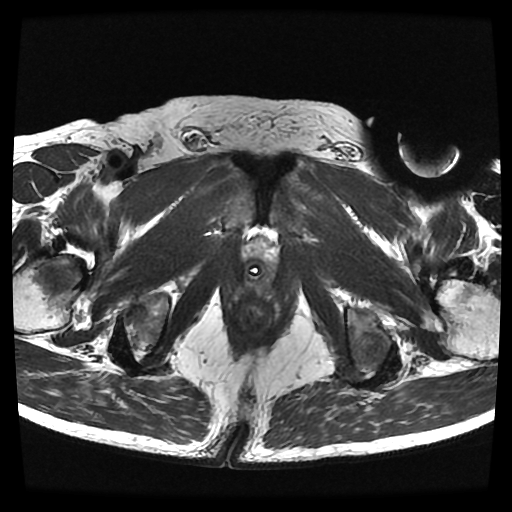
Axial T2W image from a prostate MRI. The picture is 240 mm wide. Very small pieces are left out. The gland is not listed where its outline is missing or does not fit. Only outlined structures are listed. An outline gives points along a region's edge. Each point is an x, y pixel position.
- Level: apex.
- Position of the prostate gland: outline 255,234 274,239 284,257 282,276 265,292 249,290 237,269 242,244.
- Position of the periprostatic adipose tissue: outline 257,220 260,220 261,224 278,230 281,234 281,244 277,244 268,237 260,235 245,238 246,229. It lies anterior to the gland.
- No lesion is outlined on this slice.